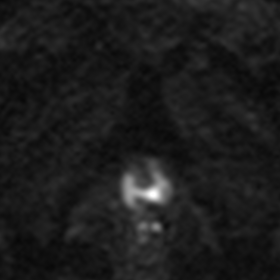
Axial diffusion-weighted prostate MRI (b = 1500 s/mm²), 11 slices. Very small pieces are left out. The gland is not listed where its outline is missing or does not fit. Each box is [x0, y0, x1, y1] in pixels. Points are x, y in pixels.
Picture 1. The prostate gland is at box [114, 152, 182, 217]. The lesion lies in the left side of the gland, crossing the midline: box [136, 174, 173, 208].
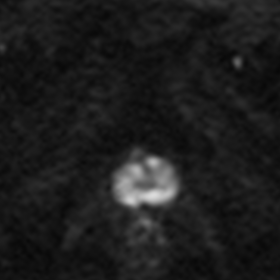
Picture 2. Prostate gland: box [105, 142, 192, 220]. The lesion (left posterior gland, crossing the midline): box [133, 180, 179, 211].
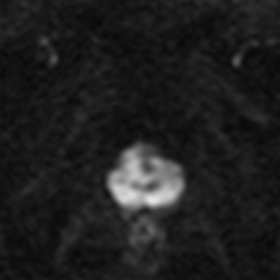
Picture 3. Prostate gland: box [95, 139, 201, 220]. The lesion lies in the posterior gland on both sides of the midline: box [105, 167, 192, 214].
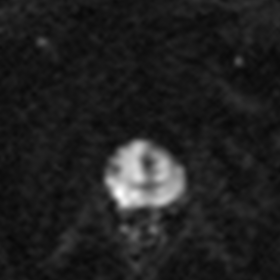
Picture 4. Position of the prostate gland: box [98, 130, 195, 220]. The lesion (right posterior gland): box [105, 170, 151, 211].
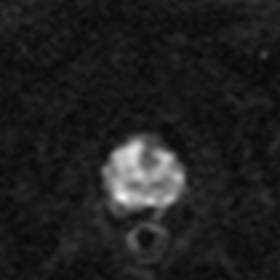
Picture 5. Position of the prostate gland: box [95, 127, 195, 220]. The lesion lies in the right side of the gland: box [101, 139, 151, 214].
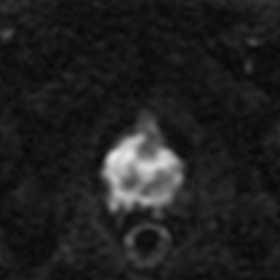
Picture 6. Position of the prostate gland: box [89, 108, 195, 214]. The lesion is in the right side of the gland, at box [96, 127, 148, 189].
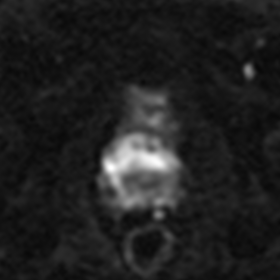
Picture 7. The prostate gland is at box [92, 83, 195, 217]. The lesion is in the gland on both sides of the midline, at box [98, 130, 182, 192].
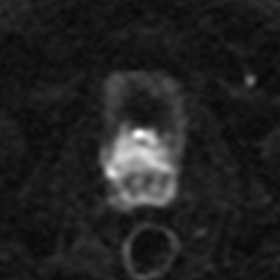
Picture 8. Prostate gland: box [89, 118, 189, 217]. The lesion lies in the gland on both sides of the midline: box [101, 127, 179, 183].
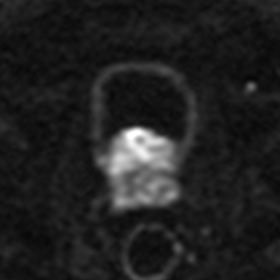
Picture 9. Position of the prostate gland: box [92, 121, 192, 217]. The lesion lies in the anterior gland on both sides of the midline: box [105, 127, 179, 180].
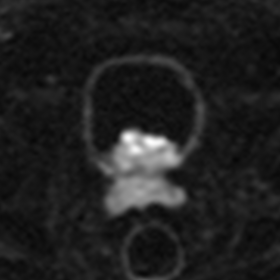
Picture 10. The prostate gland is at box [92, 114, 195, 223]. The lesion (anterior gland on both sides of the midline): box [108, 124, 182, 174].
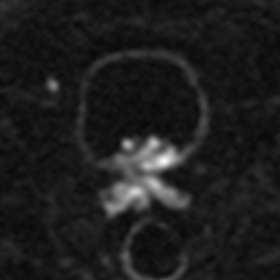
Picture 11. The lesion lies in the prostate region, mostly right of the midline: (131, 196).
The gland's cross-section is largest on picture 7. The lesion is in the gland on both sides of the midline, on pictures 1 to 11; markedly hyperintense to the adjacent tissue on picture 7.